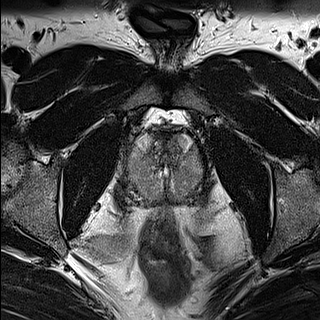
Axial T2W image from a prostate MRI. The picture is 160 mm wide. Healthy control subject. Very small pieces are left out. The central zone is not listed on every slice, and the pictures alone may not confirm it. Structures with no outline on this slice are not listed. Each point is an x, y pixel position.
The peripheral zone lies on both sides: on the right at (147, 178); on the left at (187, 178). The transition zone is at (164, 151). Anterior fibromuscular stroma: (162, 134). On this slice the prostate is 38 mm wide and 37 mm front to back. The peripheral zone has higher T2 signal than the transition zone.